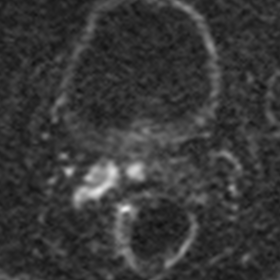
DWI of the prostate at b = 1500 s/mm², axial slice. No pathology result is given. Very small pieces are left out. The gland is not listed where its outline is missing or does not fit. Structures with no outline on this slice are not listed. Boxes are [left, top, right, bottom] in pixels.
Findings: The lesion lies in the prostate region, right of the midline: box [67, 152, 125, 214].